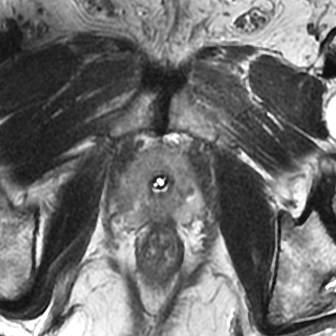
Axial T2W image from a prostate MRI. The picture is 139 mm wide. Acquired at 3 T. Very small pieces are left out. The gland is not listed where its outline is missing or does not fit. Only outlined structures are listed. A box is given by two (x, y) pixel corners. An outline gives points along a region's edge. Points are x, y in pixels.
- This slice is at the apex.
- Position of the prostate gland: box (105, 143)-(210, 235).
- Periprostatic fat: outline (139, 129) (160, 134) (168, 134) (172, 131) (187, 132) (194, 138) (195, 145) (173, 143) (126, 145) (131, 134). It is outlined anterior to the prostate. Its area is about 0.1 times that of the gland on this slice.
- The lesion is in the gland on both sides of the midline, in 2 parts on this slice, at outline (154, 148) (184, 151) (193, 164) (191, 173) (184, 175) (179, 170) (168, 167) (157, 169) (130, 196) (119, 197) (114, 194) (110, 188) (110, 177) (117, 164) (135, 152); box (147, 187)-(196, 228). It takes up about 45% of the gland's cross-section.
- On this slice the prostate is 43 mm wide and 41 mm front to back.